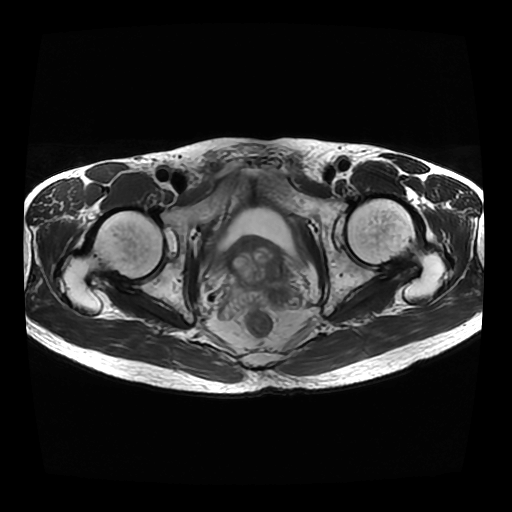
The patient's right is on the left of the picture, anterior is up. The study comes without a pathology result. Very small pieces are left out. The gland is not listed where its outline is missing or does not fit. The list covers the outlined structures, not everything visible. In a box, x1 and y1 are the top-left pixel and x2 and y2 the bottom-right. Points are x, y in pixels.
{"study": "Axial T2W image from a prostate MRI", "level": "base", "prostate gland": "box x1=226 y1=237 x2=294 y2=293", "central gland": "(252, 267)", "lesion": "left side of the gland; (277, 272); hypointense to the adjacent tissue"}